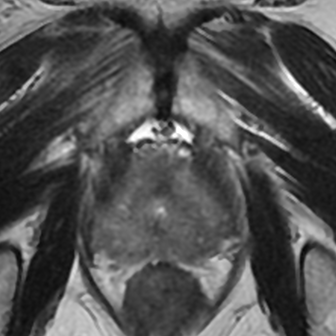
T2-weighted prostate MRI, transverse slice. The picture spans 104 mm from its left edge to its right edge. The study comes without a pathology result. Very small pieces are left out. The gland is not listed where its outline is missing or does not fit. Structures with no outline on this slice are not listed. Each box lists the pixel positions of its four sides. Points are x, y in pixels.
- Position of the prostate gland: box left=83, top=144, right=235, bottom=268.
- Periprostatic adipose tissue: (160, 126). It is outlined anterior to the prostate. In the midline the fat in front of the gland is 8 mm thick.
- No lesion is outlined on this slice.